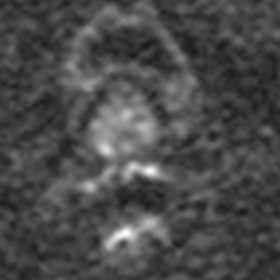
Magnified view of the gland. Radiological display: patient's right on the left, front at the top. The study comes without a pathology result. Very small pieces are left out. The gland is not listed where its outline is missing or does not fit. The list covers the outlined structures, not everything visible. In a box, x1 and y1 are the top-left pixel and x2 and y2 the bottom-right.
DWI of the prostate at b = 2000 s/mm², axial slice. Position of the prostate: box x1=75 y1=65 x2=172 y2=205. The lesion (prostate region, across the midline): box x1=75 y1=154 x2=172 y2=205. It occupies about 35% of the gland on this slice.